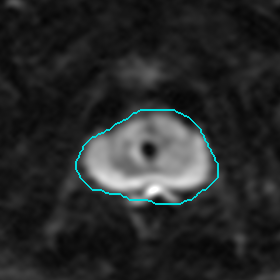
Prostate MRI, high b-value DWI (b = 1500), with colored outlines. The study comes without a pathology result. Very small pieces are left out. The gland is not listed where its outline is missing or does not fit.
- Outlined in cyan: the prostate gland.